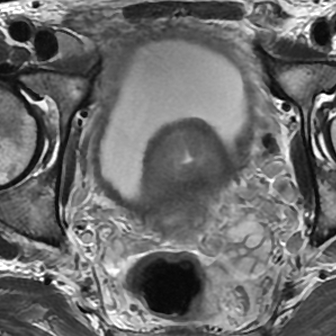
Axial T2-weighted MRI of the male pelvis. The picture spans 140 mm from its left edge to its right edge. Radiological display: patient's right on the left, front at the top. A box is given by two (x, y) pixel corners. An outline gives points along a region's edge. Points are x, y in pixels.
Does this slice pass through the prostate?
Yes.
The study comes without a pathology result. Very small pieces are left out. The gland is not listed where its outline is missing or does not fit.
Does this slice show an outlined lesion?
No.
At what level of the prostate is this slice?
Base.
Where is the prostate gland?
Outline (185, 120) (198, 120) (218, 136) (227, 156) (225, 178) (197, 198) (156, 193) (140, 171) (146, 147).
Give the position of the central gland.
Outline (185, 120) (198, 120) (218, 136) (227, 156) (225, 178) (197, 198) (156, 193) (140, 171) (146, 147).